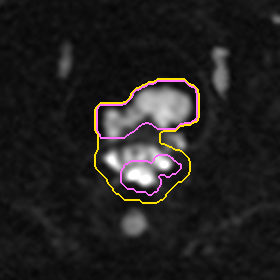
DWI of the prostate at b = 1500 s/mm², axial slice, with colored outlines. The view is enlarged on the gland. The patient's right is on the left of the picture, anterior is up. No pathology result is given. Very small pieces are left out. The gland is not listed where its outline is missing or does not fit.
The yellow line outlines the prostate gland. Outlined in magenta: a lesion in the gland on both sides of the midline, in 2 parts on this slice.